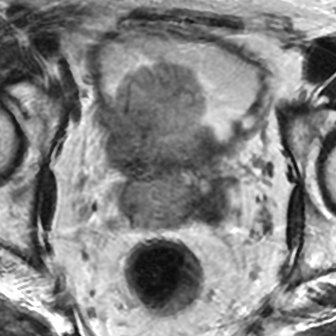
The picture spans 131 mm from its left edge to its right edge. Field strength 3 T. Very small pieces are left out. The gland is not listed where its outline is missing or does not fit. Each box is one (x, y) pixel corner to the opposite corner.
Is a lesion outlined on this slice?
Yes, one.
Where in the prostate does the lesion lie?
In the prostate region, across the midline.
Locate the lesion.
Box (108, 125) to (235, 232).
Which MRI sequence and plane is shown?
Axial T2-weighted MRI of the prostate.